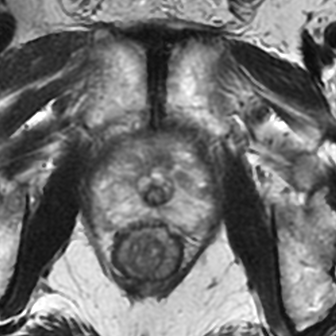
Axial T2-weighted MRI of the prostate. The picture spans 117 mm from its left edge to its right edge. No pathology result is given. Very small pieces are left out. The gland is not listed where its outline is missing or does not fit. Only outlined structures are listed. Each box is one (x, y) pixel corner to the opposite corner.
- The slice passes through the prostate at the apex.
- Position of the prostate gland: box (85, 127) to (221, 235).
- This slice has no outlined lesion.